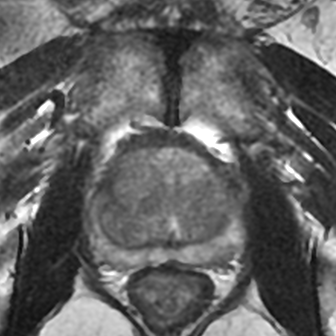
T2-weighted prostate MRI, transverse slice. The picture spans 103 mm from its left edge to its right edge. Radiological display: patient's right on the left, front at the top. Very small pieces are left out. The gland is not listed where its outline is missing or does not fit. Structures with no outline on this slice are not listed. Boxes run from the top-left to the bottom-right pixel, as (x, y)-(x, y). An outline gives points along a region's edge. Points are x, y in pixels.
Findings: Position of the prostate: box (85, 126)-(251, 274). The central gland is at box (104, 143)-(225, 246). The periprostatic fat is at outline (127, 108) (159, 112) (170, 117) (185, 111) (200, 111) (213, 115) (223, 122) (234, 137) (240, 152) (240, 162) (232, 162) (204, 137) (194, 132) (172, 126) (151, 126) (124, 138) (108, 149) (95, 167) (86, 190) (82, 191) (81, 160) (89, 136) (106, 118). It is outlined anterior to and on both sides of the prostate, more on the right. The lesion is in the right central gland, at box (106, 176)-(132, 217). It measures 13 x 8 mm. Relative to the tissue around it, it is mildly hypointense.